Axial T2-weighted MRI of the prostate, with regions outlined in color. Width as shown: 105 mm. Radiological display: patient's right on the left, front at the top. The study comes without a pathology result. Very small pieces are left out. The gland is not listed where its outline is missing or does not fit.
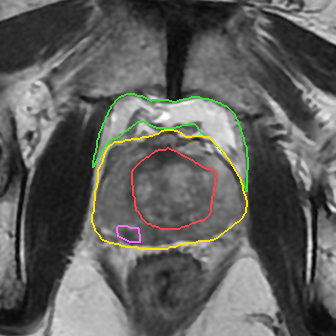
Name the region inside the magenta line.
A lesion in the right posterior peripheral zone.
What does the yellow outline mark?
The prostate.
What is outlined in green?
The periprostatic fat.
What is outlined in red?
The central gland.
Level: mid-gland. About 40% of the gland's area here is central gland.